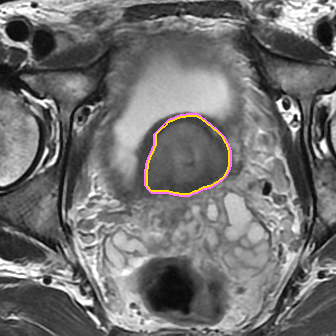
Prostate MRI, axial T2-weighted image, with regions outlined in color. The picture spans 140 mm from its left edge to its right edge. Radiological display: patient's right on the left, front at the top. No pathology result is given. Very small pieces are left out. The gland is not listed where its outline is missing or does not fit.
The yellow line outlines the central gland. Magenta: the prostate gland.
The slice passes through the prostate at the base.